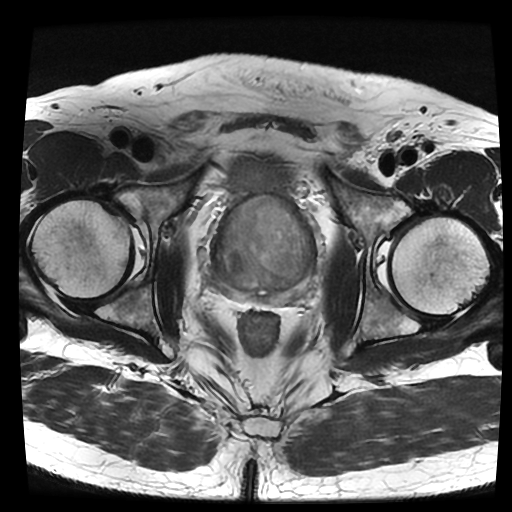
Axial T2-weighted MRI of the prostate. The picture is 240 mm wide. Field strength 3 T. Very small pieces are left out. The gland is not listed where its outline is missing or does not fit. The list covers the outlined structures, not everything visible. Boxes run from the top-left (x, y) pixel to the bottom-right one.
{"level": "mid-gland", "prostate": "box (205, 193) to (324, 309)", "central gland": "box (214, 198) to (314, 291)", "lesion": "none outlined", "gland size": "56 x 54 mm (transverse x anteroposterior)", "central gland share": "about 70% of the gland's area"}